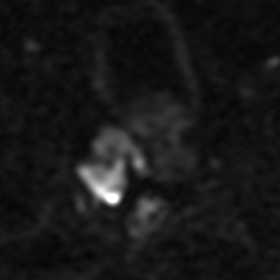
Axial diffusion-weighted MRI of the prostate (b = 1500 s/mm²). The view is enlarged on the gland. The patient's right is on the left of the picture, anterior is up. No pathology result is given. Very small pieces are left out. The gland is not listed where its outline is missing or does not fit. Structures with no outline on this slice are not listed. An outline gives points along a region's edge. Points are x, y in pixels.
Findings: Position of the prostate gland: outline 154,91 170,92 192,117 199,163 171,185 133,182 124,208 105,210 85,198 78,164 91,155 92,136 118,110. The lesion lies in the right side of the gland: outline 108,131 128,132 142,150 142,162 125,169 119,206 100,202 85,187 85,172 99,161 99,141. It takes up about 30% of the gland's cross-section. It is markedly hyperintense to the adjacent prostate tissue.